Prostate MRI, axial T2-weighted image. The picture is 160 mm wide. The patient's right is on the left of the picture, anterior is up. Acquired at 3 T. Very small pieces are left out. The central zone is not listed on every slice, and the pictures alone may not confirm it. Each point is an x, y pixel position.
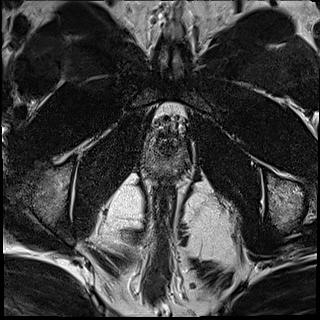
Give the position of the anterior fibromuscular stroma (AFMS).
(168, 134).
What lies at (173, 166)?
The peripheral zone.